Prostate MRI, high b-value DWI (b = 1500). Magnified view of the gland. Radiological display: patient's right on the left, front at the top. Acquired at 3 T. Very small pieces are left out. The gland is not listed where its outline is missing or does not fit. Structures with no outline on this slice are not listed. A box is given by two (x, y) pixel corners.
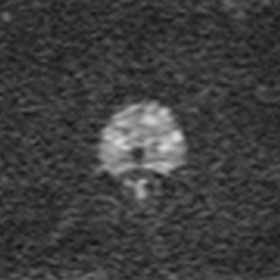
Prostate gland: box (88, 93)-(197, 186). No lesion is outlined on this slice.